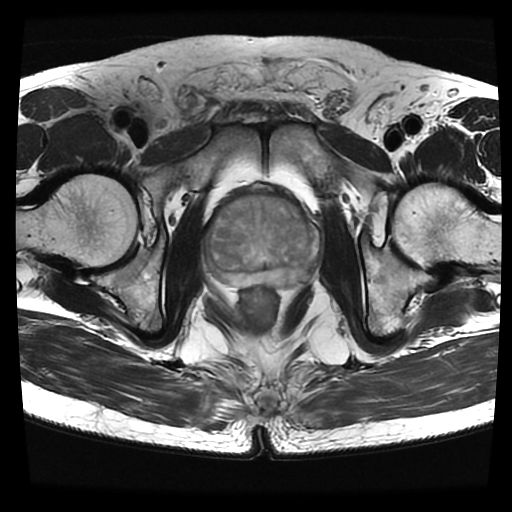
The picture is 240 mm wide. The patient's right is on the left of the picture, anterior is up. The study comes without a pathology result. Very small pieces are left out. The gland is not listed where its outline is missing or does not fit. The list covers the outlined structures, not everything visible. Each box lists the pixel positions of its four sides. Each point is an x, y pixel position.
Prostate MRI, axial T2-weighted image. Level: mid-gland. Position of the prostate gland: box left=201, top=191, right=321, bottom=290. Position of the central gland: (256, 231). The periprostatic fat is at (285, 172). It lies anterior to the gland. Anterior midline fat thickness: 4 mm. Fat-to-gland area ratio on this slice: about 0.3. This slice has no outlined lesion. On this slice the prostate is 56 mm wide and 46 mm front to back. The central gland makes up about 65% of the gland's cross-section.